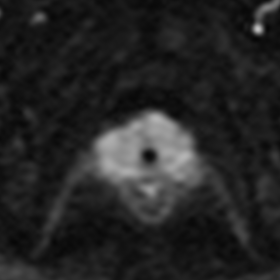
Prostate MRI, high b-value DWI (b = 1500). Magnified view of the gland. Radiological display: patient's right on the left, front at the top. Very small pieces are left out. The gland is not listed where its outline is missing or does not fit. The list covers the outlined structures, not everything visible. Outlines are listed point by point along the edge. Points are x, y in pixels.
{"prostate": "outline 150,104 168,104 193,136 200,181 189,189 111,186 84,164 84,150 99,131", "lesion": "right side of the gland; outline 116,127 130,131 138,142 142,178 112,178 93,159 98,142; about 25% of the gland's cross-section"}